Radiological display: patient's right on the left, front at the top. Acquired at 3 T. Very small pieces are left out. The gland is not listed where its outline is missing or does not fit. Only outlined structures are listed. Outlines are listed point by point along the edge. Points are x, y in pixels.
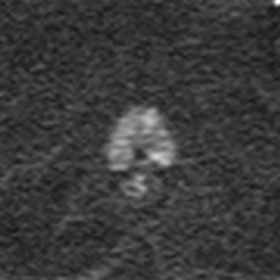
- Prostate MRI, high b-value DWI (b = 1500).
- The prostate gland is at outline (134, 99) (159, 100) (181, 131) (184, 167) (177, 174) (104, 176) (100, 162) (104, 131) (113, 112).
- No lesion is outlined on this slice.